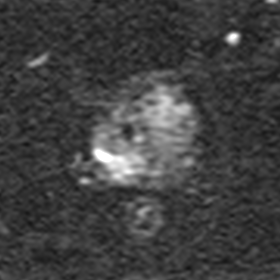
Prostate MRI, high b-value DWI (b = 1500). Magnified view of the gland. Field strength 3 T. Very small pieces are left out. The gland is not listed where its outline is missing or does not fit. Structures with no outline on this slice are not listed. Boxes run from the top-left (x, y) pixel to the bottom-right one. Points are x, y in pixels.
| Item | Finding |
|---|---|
| Prostate | box (82, 62) to (209, 196) |
| Lesion | right posterior gland; (104, 158); markedly hyperintense to the adjacent tissue |